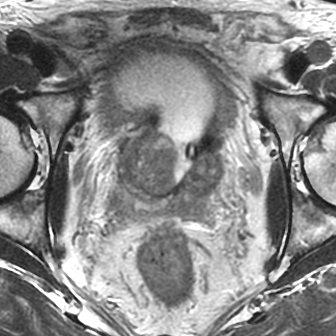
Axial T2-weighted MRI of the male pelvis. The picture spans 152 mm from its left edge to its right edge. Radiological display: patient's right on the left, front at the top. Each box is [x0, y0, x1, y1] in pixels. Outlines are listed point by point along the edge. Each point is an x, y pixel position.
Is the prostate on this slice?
Yes.
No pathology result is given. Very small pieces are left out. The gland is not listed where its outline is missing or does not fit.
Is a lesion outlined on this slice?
No.
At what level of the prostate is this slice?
Base.
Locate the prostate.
Box [119, 129, 222, 199].